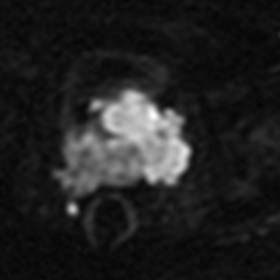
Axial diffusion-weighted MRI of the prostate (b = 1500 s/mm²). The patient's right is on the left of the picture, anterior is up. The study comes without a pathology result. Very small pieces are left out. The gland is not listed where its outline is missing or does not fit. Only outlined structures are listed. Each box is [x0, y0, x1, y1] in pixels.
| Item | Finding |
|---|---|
| Prostate | box [57, 84, 195, 195] |
| Lesion | left side of the gland, crossing the midline; box [95, 93, 189, 180]; about 45% of the gland's cross-section; markedly hyperintense to the adjacent tissue |